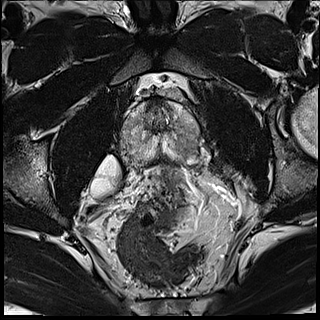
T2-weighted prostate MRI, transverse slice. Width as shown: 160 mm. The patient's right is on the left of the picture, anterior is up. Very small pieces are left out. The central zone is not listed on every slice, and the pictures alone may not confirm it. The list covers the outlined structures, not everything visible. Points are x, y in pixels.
The peripheral zone lies on both sides: on the right at (138, 148); on the left at (182, 145). The transition zone (TZ) is at (159, 121). Position of the anterior fibromuscular stroma (AFMS): (152, 103). The peripheral zone is hyperintense to the transition zone.